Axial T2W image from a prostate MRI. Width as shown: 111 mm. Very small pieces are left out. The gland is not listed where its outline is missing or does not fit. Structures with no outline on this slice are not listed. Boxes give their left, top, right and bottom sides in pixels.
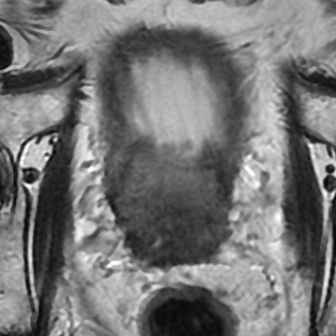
{"level": "base", "prostate": "box left=114, top=141, right=238, bottom=269", "lesion": "prostate region, across the midline; box left=143, top=200, right=223, bottom=263; 27 x 21 mm; about 30% of the gland's cross-section; hypointense to the adjacent tissue"}